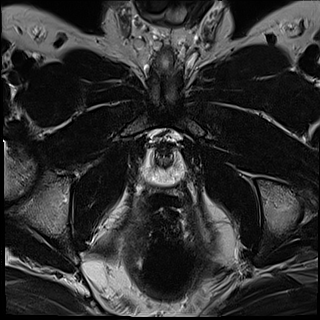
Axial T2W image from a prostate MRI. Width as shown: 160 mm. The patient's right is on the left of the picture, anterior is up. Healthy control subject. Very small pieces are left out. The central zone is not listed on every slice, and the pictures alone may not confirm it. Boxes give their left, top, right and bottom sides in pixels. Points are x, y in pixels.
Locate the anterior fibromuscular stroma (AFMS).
Box left=155, top=143, right=174, bottom=148.
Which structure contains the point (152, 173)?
The peripheral zone (PZ).